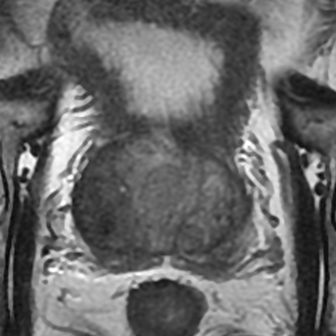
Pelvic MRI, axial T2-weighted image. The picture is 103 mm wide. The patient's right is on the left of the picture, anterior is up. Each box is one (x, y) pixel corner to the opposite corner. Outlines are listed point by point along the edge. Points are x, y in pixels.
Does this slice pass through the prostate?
Yes.
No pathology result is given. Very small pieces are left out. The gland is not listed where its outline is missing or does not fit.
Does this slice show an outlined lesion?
Yes, one.
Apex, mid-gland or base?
Base.
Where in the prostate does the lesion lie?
In the right side of the gland.
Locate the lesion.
Box (74, 170) to (126, 239).
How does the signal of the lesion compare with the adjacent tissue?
Hypointense.
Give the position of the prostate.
Box (71, 128) to (248, 260).